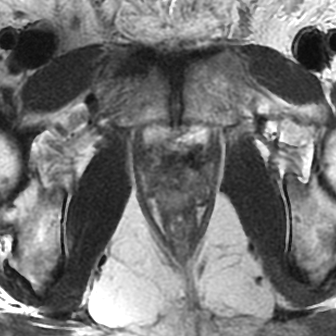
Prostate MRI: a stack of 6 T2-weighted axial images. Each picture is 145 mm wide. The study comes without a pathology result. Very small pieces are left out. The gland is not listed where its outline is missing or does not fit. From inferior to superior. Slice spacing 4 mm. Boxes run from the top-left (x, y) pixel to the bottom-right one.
Picture 1, apex. Prostate gland: box (147, 151) to (217, 221). The lesion (gland on both sides of the midline): box (155, 169) to (209, 216).
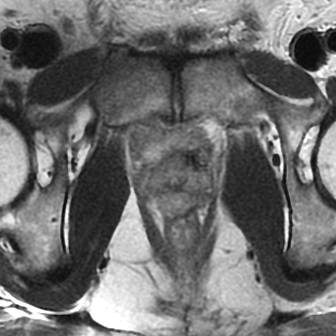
Picture 2, apex. Position of the prostate gland: box (127, 120) to (221, 222). The lesion (gland on both sides of the midline, in 2 parts on this slice): box (127, 120) to (215, 168); box (157, 171) to (213, 218).
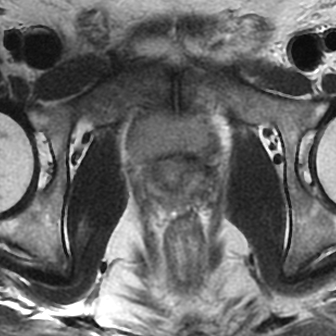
Picture 3, mid-gland. Prostate gland: box (127, 110) to (229, 218). The lesion lies in the gland on both sides of the midline, in 2 parts on this slice: box (127, 110) to (219, 164); box (180, 166) to (221, 209).
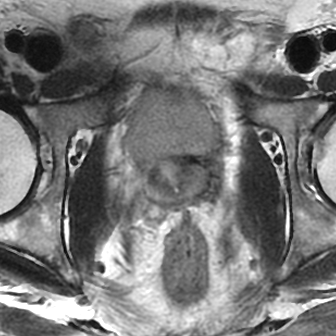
Picture 4, mid-gland. Position of the prostate gland: box (125, 84) to (235, 211). The lesion is in the gland on both sides of the midline, in 2 parts on this slice, at box (125, 84) to (225, 160); box (196, 156) to (229, 204).
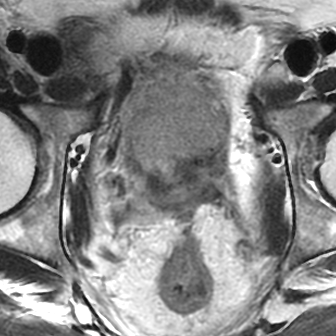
Picture 5, base. The prostate gland is at box (122, 80) to (234, 224). The lesion is in the gland on both sides of the midline, in 2 parts on this slice, at box (122, 80) to (228, 170); box (149, 165) to (224, 211).
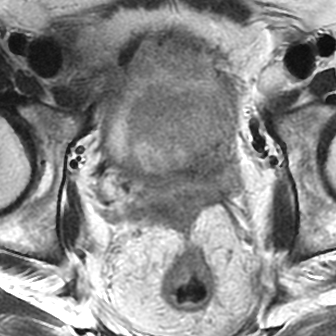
Picture 6. The lesion lies in the prostate region, across the midline: box (128, 144) to (246, 236).
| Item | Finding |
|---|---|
| Gland | 48 x 62 x 24 mm (transverse x anteroposterior x craniocaudal), about 37 mL |
| Lesion | gland on both sides of the midline; pictures 1 to 6, largest on picture 5, about 26 mL |